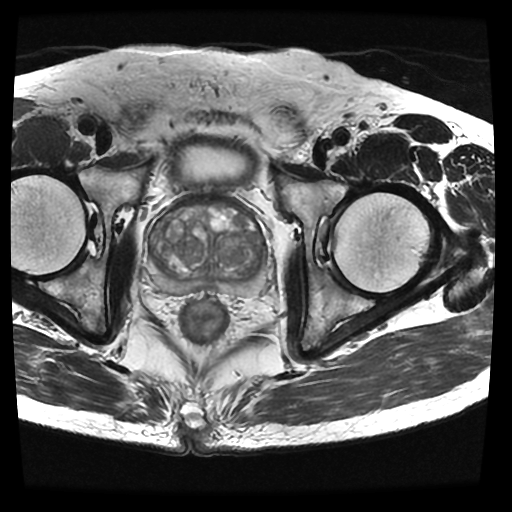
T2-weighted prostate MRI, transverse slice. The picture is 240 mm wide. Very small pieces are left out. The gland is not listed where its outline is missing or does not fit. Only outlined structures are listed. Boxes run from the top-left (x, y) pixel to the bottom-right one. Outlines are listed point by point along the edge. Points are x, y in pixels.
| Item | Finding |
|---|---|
| Level | mid-gland |
| Prostate | box (144, 195) to (271, 297) |
| Central gland | box (151, 203) to (260, 282) |
| Periprostatic fat | (166, 164); outline 238,187 260,188 268,194 282,216 289,220 297,221 300,225 300,237 290,258 281,300 278,251 270,227 267,221 246,199 234,198 235,189; on both sides of the gland, more on the left; 0.2 times the gland's area |
| Lesion | none outlined |
| Central gland share | about 70% of the gland's area |